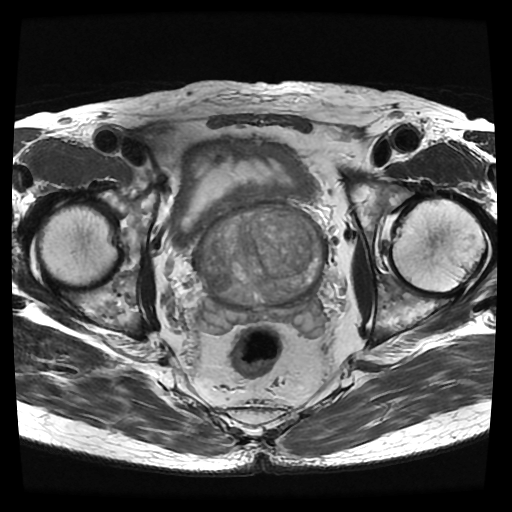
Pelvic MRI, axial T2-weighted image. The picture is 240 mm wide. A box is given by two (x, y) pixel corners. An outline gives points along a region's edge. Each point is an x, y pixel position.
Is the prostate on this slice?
Yes.
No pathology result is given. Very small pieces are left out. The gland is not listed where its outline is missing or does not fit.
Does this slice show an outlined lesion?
No.
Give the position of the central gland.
Box (193, 201)-(329, 311).
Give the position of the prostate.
Box (193, 201)-(329, 311).